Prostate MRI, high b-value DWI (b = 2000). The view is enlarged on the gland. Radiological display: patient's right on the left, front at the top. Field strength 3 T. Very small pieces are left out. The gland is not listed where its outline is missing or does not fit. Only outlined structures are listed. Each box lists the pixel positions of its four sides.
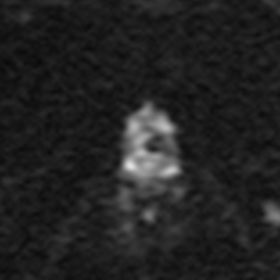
The prostate gland is at box left=117, top=98, right=192, bottom=191. This slice has no outlined lesion.